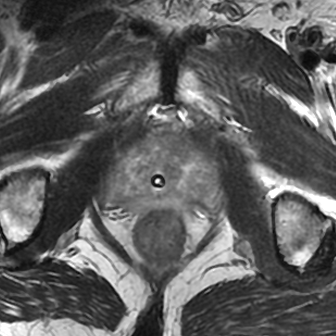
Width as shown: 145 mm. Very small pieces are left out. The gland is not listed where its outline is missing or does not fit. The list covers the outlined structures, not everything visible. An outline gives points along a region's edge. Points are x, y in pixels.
Axial T2-weighted MRI of the prostate. This slice is at the apex. Position of the prostate gland: outline 156,132 188,132 203,139 223,181 219,213 120,206 105,197 103,173 115,148 131,134. Periprostatic fat: outline 157,101 186,105 197,112 198,122 173,133 153,133 146,115. It is outlined anterior to the prostate. This slice has no outlined lesion.